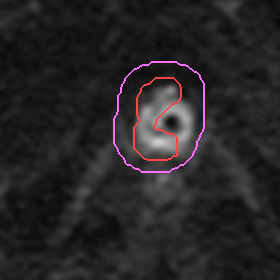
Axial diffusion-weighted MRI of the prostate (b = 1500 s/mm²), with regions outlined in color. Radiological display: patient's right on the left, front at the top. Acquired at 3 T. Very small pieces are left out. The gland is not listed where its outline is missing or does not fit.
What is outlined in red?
A lesion in the gland on both sides of the midline.
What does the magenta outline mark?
The prostate gland.
Relative to the tissue around it, the lesion is markedly hyperintense.